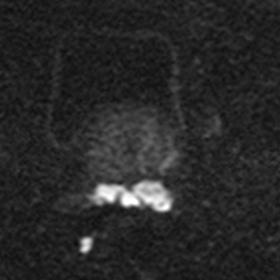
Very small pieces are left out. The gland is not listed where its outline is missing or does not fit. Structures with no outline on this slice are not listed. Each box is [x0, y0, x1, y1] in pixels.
- Axial diffusion-weighted MRI of the prostate (b = 1500 s/mm²).
- The prostate gland is at box [70, 105, 180, 221].
- The lesion is in the prostate region, across the midline, at box [70, 172, 180, 221]. It occupies about 45% of the gland on this slice. Relative to the tissue around it, it is markedly hyperintense.